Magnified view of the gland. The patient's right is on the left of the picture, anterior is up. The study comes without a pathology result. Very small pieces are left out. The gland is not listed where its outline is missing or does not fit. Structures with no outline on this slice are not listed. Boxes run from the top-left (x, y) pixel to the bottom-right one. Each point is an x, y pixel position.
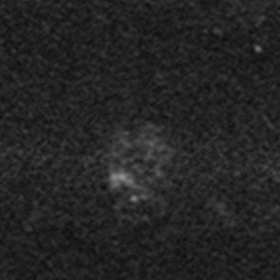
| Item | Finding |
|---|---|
| Study | DWI of the prostate at b = 1500 s/mm², axial slice |
| Prostate gland | box (98, 117) to (180, 208) |
| Lesion | right posterior gland, crossing the midline; (118, 178); hyperintense to the adjacent tissue |